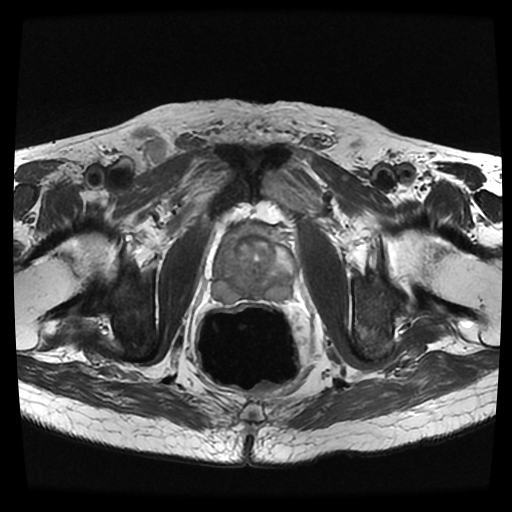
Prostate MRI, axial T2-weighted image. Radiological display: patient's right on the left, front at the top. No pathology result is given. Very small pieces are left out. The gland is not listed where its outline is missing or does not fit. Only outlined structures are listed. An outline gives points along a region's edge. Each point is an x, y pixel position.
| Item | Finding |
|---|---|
| Level | apex |
| Prostate gland | outline 248,221 269,224 288,241 296,267 297,296 291,305 214,302 221,238 229,226 |
| Periprostatic adipose tissue | outline 260,201 270,201 276,204 297,225 303,270 305,274 305,289 311,299 312,309 307,310 298,297 298,261 290,248 290,242 287,236 264,219 249,218 243,221 237,221 226,230 220,238 213,254 211,262 213,306 201,313 190,314 189,311 199,295 199,273 196,260 204,245 208,231 226,213 236,207; anterior to and on both sides of the gland; 0.5 times the gland's area |
| Lesion | gland on both sides of the midline; outline 238,227 266,229 281,241 291,270 290,299 218,299 222,247; about 80% of the gland's cross-section |